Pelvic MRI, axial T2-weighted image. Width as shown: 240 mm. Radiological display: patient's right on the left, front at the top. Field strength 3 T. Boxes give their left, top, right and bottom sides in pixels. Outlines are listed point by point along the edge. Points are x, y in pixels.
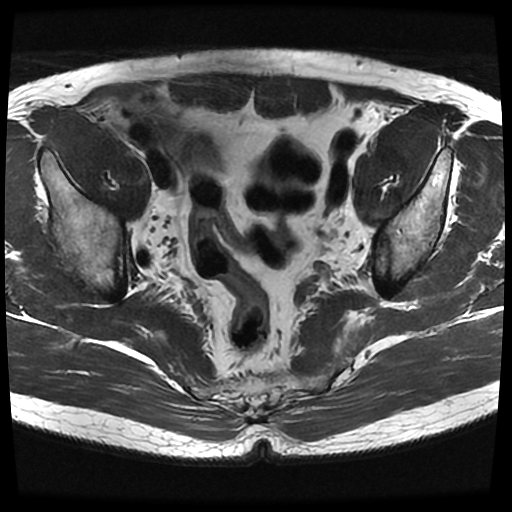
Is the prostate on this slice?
No. The slice is superior to the prostate base.